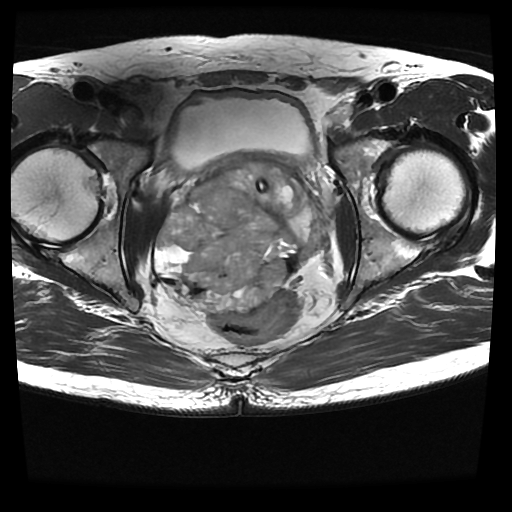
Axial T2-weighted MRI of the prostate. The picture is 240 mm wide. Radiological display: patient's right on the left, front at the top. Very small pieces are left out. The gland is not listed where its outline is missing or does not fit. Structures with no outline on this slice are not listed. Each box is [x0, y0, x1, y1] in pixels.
Findings: Position of the prostate: box [150, 157, 325, 316]. The lesion (gland on both sides of the midline): box [159, 167, 301, 311]. Size on this slice: 72 x 65 mm. It occupies about 70% of the gland on this slice. On this slice the prostate is 82 mm wide and 75 mm front to back.